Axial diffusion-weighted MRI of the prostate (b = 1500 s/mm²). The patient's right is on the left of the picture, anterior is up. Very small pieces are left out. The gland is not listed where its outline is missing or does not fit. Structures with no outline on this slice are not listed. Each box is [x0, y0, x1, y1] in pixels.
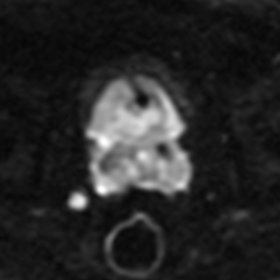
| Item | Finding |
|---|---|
| Prostate | box [79, 63, 196, 203] |
| Lesion | right anterior gland, crossing the midline; box [91, 77, 162, 154]; about 25% of the gland's cross-section; hyperintense to the adjacent tissue |